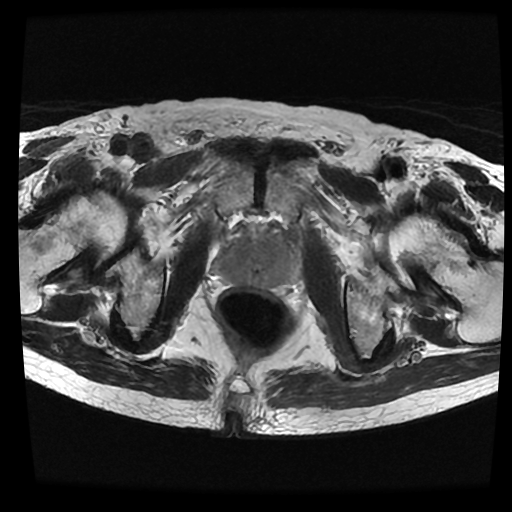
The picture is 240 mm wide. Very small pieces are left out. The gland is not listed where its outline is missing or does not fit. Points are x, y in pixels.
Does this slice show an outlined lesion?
Yes, one.
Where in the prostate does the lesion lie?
In the right side of the gland, crossing the midline.
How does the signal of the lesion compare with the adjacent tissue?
Mildly hypointense.
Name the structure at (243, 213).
The periprostatic fat.
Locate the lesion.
(231, 262).
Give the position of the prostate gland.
(266, 255).
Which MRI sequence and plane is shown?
Prostate MRI, axial T2-weighted image.